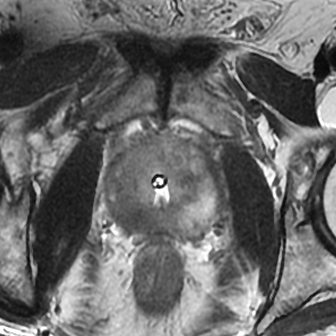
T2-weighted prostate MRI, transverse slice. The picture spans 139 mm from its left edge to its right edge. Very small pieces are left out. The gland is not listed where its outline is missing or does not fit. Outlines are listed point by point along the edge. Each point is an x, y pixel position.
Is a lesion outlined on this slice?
Yes, one.
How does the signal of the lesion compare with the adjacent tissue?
Mildly hypointense.
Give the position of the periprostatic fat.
Outline (139, 114) (145, 114) (146, 117) (152, 118) (159, 127) (147, 133) (131, 135) (115, 143) (115, 138) (124, 123); outline (175, 114) (189, 114) (199, 119) (210, 131) (213, 146) (194, 134) (182, 131) (162, 131) (161, 126) (165, 121).
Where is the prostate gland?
Outline (147, 131) (188, 136) (209, 154) (221, 214) (206, 240) (137, 240) (106, 220) (102, 175) (121, 145).
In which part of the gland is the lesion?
In the right side of the gland.
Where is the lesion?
Outline (146, 137) (154, 138) (156, 146) (142, 170) (139, 192) (145, 206) (158, 209) (167, 221) (166, 231) (158, 236) (138, 235) (119, 228) (112, 221) (105, 200) (116, 163) (126, 150).